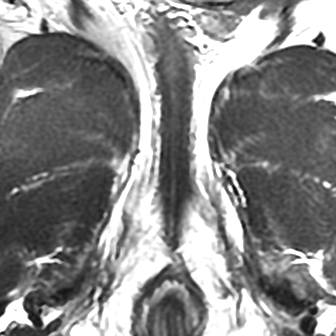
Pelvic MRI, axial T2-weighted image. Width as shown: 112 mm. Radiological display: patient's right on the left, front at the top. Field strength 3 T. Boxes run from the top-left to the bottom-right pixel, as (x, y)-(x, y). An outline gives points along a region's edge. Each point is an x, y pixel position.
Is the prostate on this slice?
This slice does not pass through the prostate. The slice is inferior to the prostate apex.